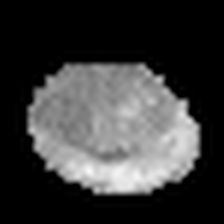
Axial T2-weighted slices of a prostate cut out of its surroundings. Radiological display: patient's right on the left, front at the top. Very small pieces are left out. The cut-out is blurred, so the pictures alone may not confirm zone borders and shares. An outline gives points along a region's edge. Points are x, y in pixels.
Picture 1. The central gland is at outline (72, 62) (138, 62) (163, 75) (177, 96) (171, 132) (132, 160) (58, 146) (33, 114) (33, 90).
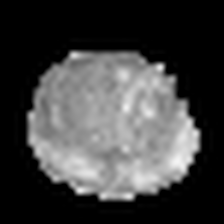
Picture 2. The central gland is at outline (72, 52) (138, 52) (162, 64) (176, 80) (175, 145) (150, 159) (89, 158) (60, 146) (33, 90).
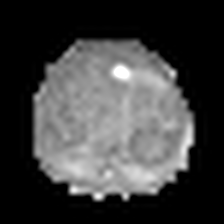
Picture 3. Central gland: outline (78, 39) (138, 39) (176, 71) (183, 125) (163, 158) (72, 159) (34, 134) (45, 66).
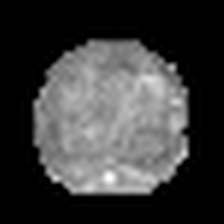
Picture 4. Position of the central gland: outline (90, 40) (138, 40) (175, 65) (188, 91) (175, 157) (150, 170) (103, 164) (78, 176) (46, 162) (34, 144) (34, 102) (51, 66).
{"central gland": "about 70% of the outlined gland", "peripheral zone": "about 30% of the outlined gland"}